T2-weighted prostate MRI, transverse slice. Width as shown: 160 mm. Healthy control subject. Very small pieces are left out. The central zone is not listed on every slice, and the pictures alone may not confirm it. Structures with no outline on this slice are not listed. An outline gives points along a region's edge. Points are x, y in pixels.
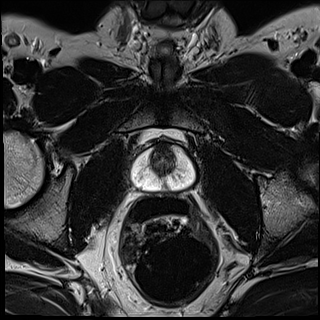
{"peripheral zone (PZ)": "right outline 152,147 148,165 162,181 158,192 138,190 131,182 133,165 138,156; left outline 174,146 182,149 190,158 190,161 195,169 195,180 187,188 172,191 172,188 168,184 168,178 177,169 179,161 179,158 173,149", "transition zone": "outline 157,149 176,152 177,169 169,176 158,177 150,168 150,154", "anterior fibromuscular stroma (AFMS)": "outline 156,144 173,144 173,147 155,150 153,146", "gland size": "32 x 24 mm (transverse x anteroposterior)", "transition zone share": "about 30% of the gland's area", "peripheral zone signal": "hyperintense to the transition zone"}